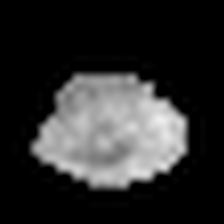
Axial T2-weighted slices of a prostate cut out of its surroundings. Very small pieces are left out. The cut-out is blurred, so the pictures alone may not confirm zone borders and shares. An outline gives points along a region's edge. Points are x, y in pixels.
Picture 1. Position of the peripheral zone (PZ): outline 166,101 186,118 186,153 168,171 150,180 135,181 120,189 92,188 42,163 32,153 41,125 52,118 76,155 133,155 161,128.
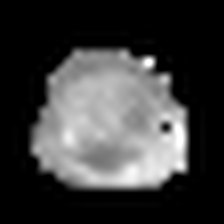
Picture 2. Position of the peripheral zone (PZ): outline 174,101 187,116 186,169 159,188 67,188 51,173 42,171 32,153 32,126 44,110 69,155 141,155 149,141 169,128.
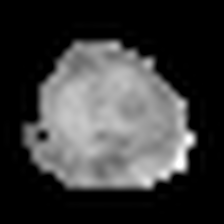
Picture 3. The peripheral zone (PZ) is at outline 174,93 186,102 194,145 188,152 186,169 151,188 67,188 51,173 42,171 24,145 24,127 35,124 43,138 61,141 76,155 102,157 112,164 134,163 151,154 155,143 169,135.
The central gland accounts for about 65% of the outlined gland volume. The peripheral zone accounts for about 35% of the outlined gland volume.